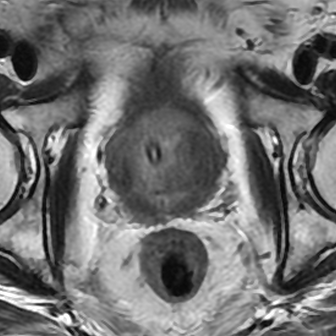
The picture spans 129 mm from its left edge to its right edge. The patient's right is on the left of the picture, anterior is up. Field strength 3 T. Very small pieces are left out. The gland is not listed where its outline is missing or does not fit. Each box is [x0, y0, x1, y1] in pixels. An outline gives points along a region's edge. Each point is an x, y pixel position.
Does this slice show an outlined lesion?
Yes, two separate areas.
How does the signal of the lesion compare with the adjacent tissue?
Hypointense.
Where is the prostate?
Box [101, 100, 235, 233].
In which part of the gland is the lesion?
In the gland on both sides of the midline, in 2 parts on this slice.
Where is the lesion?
Outline 112,154 122,154 128,164 132,176 130,192 144,190 156,206 169,214 167,226 144,227 131,217 127,209 128,197 116,196 111,188 109,158; box [174, 130, 229, 215].
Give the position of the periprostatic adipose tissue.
Outline 110,75 124,78 129,86 125,108 114,121 101,156 115,219 96,240 87,277 75,281 67,267 67,231 83,112 95,84; outline 216,69 232,78 254,200 262,219 280,245 280,266 269,283 262,264 232,222 227,217 208,212 229,185 235,168 235,154 230,143 196,95 201,76.
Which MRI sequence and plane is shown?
Prostate MRI, axial T2-weighted image.